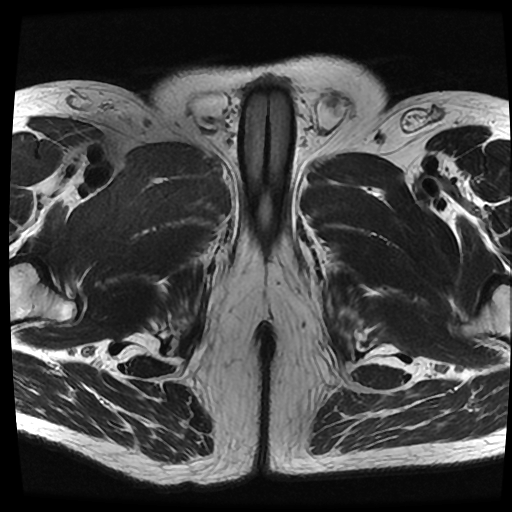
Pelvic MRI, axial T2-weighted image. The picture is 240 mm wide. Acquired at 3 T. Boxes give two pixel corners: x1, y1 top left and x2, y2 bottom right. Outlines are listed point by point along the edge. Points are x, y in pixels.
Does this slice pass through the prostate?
No. The slice is inferior to the prostate apex.